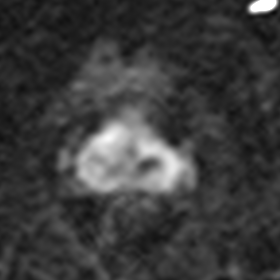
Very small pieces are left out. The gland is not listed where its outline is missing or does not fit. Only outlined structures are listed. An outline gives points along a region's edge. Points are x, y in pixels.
Prostate MRI, high b-value DWI (b = 1500). The prostate gland is at outline 111,110 140,114 196,158 200,191 193,205 104,205 74,183 70,151. No lesion is outlined on this slice.